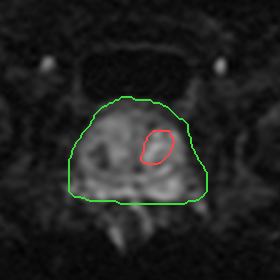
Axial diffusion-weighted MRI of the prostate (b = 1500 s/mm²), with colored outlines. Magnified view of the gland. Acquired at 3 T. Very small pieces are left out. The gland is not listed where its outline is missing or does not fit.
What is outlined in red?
A lesion in the left side of the gland.
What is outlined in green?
The prostate.
The lesion is hyperintense to the adjacent prostate tissue.